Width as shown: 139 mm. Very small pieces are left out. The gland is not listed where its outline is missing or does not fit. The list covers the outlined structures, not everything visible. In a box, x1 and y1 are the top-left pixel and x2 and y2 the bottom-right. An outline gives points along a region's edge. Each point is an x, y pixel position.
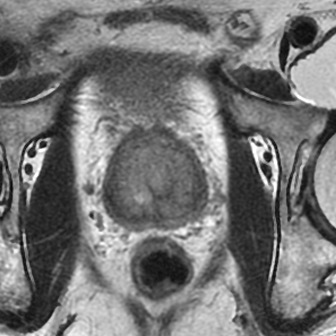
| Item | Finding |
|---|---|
| Study | T2-weighted prostate MRI, transverse slice |
| Level | mid-gland |
| Prostate gland | box x1=102 y1=126 x2=206 y2=228 |
| Periprostatic fat | outline 85,79 94,79 103,88 123,124 97,181 98,202 114,223 146,231 162,229 155,241 105,250 94,245 87,235 71,170 68,125 71,98; outline 190,71 201,72 213,83 229,160 233,225 226,236 216,240 176,240 171,236 177,228 198,219 209,201 207,178 196,154 162,119 174,87; on both sides of the gland; 1.5 times the gland's area |
| Lesion | none outlined |
| Gland size | 43 x 42 mm (transverse x anteroposterior) |